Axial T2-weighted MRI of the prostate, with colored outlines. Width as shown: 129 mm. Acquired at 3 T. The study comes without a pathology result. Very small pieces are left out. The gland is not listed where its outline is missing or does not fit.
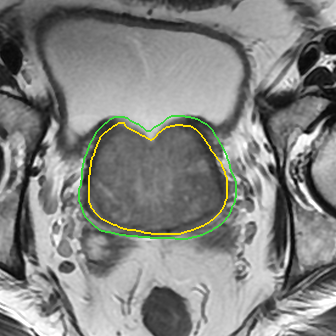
Outlines: The yellow line outlines the central gland. Outlined in green: the prostate gland.
Level: base. The gland measures 60 mm transverse by 47 mm anteroposterior on this slice.